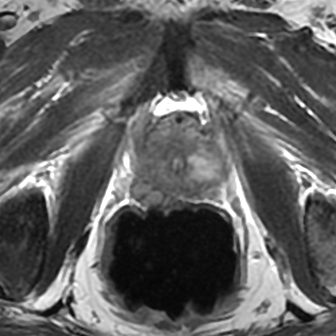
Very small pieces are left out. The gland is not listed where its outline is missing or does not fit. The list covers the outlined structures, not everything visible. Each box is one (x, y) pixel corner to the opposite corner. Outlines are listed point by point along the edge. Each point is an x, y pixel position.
Axial T2-weighted MRI of the prostate. This slice is at the apex. Position of the prostate: box (132, 120) to (236, 208). Position of the periprostatic adipose tissue: outline 161,89 203,93 212,109 211,121 202,125 192,117 152,120 149,103. It lies anterior to the gland. The lesion lies in the gland on both sides of the midline: box (136, 125) to (231, 201). It takes up about 75% of the gland's cross-section.